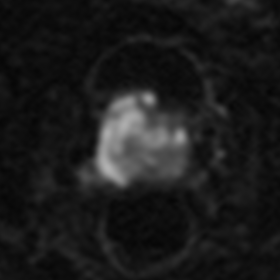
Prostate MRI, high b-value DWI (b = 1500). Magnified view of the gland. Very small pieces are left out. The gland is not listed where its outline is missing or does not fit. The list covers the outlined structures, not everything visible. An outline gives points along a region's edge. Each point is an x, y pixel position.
Findings: Prostate: outline (118, 79) (140, 80) (167, 103) (194, 107) (202, 114) (202, 152) (209, 174) (205, 185) (191, 192) (143, 189) (121, 206) (107, 204) (83, 167) (83, 122) (100, 91). The lesion is in the right side of the gland, at outline (122, 90) (140, 93) (148, 118) (136, 134) (125, 132) (114, 143) (114, 152) (132, 182) (122, 192) (112, 192) (93, 166) (93, 133) (104, 104). It occupies about 25% of the gland on this slice. Relative to the tissue around it, it is markedly hyperintense.